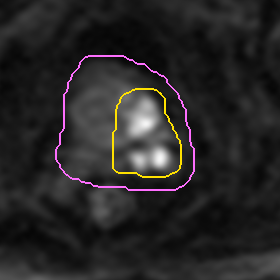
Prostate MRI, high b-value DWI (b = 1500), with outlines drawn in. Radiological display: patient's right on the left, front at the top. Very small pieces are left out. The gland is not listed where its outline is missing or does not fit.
{"magenta": "prostate", "yellow": "a lesion in the left side of the gland, crossing the midline"}